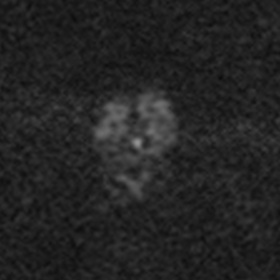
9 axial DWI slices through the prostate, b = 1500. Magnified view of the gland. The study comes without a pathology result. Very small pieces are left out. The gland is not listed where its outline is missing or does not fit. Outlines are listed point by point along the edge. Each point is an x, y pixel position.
Picture 1. The prostate gland is at outline 121,87 155,89 171,97 181,112 179,151 171,171 163,179 151,182 119,179 102,169 89,149 89,117 94,107. The lesion lies in the gland on both sides of the midline, in 2 parts on this slice: outline 114,102 127,104 131,108 134,128 129,135 126,147 141,158 141,163 133,167 109,164 104,161 96,146 96,123 99,114 107,104; outline 141,97 158,97 171,108 174,141 165,159 146,156 146,131 136,118 136,103.
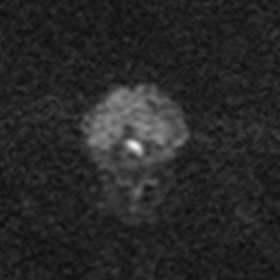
Picture 2. Position of the prostate gland: outline 121,82 158,82 183,104 193,119 194,141 180,159 145,174 104,174 89,161 81,146 81,108 92,94. The lesion is in the anterior gland on both sides of the midline, at outline 120,89 150,89 160,94 183,114 186,131 175,134 154,129 123,129 108,142 89,139 86,118 91,108 105,94.
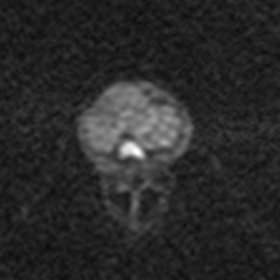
Picture 3. Position of the prostate gland: outline 109,77 155,79 170,84 185,96 198,117 199,138 191,161 181,171 165,179 134,182 99,177 84,166 71,133 71,120 84,92 94,82. The lesion (anterior gland on both sides of the midline): outline 126,82 147,84 174,100 186,115 186,128 163,134 84,134 79,129 79,117 99,92 112,84.
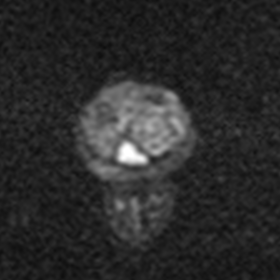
Picture 4. Prostate gland: outline 111,77 165,79 176,82 193,99 204,130 204,146 180,174 135,189 104,189 81,173 69,149 69,124 84,94. The lesion lies in the anterior gland on both sides of the midline: outline 115,84 150,84 181,97 191,110 193,134 128,134 106,142 84,139 79,134 81,110 102,89.
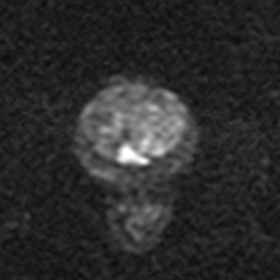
Picture 5. The prostate gland is at outline 127,79 150,79 184,95 193,104 204,130 201,161 180,179 145,194 122,194 79,179 71,153 71,125 83,100 102,84. The lesion (anterior gland on both sides of the midline): outline 115,89 160,89 170,94 191,110 191,131 180,134 156,129 116,129 98,137 82,136 84,109 94,97.
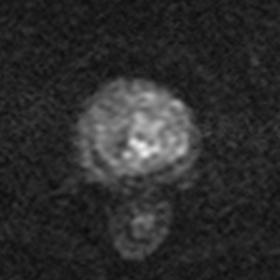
Picture 6. Prostate gland: outline 134,72 153,72 195,101 206,122 206,151 198,169 178,184 133,197 109,197 90,187 76,171 74,104 95,79. The lesion lies in the anterior gland on both sides of the midline: outline 129,82 158,82 170,89 186,105 194,125 193,134 182,139 175,132 155,132 131,142 89,142 79,136 76,113 83,100 101,87.
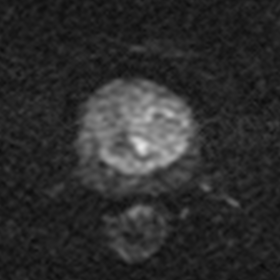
Picture 7. The prostate gland is at outline 134,77 166,77 196,100 209,125 209,163 198,184 171,197 148,202 96,202 81,193 76,178 74,114 81,98 101,82. The lesion is in the anterior gland on both sides of the midline, at outline 132,84 157,84 185,99 196,117 193,136 157,127 137,127 118,139 87,139 81,123 86,105 106,92.
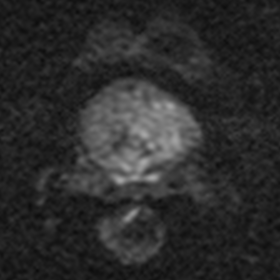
Picture 8. The prostate gland is at outline 122,74 156,77 196,110 201,125 201,151 183,174 153,184 117,184 96,176 79,156 74,136 76,108 94,87.
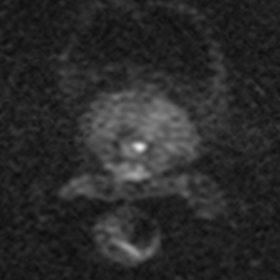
Picture 9. The prostate gland is at outline 115,89 160,89 184,100 196,115 204,135 201,163 148,187 121,187 91,166 81,156 76,143 76,113 94,97.
The lesion is in the anterior gland on both sides of the midline, on pictures 1 to 7.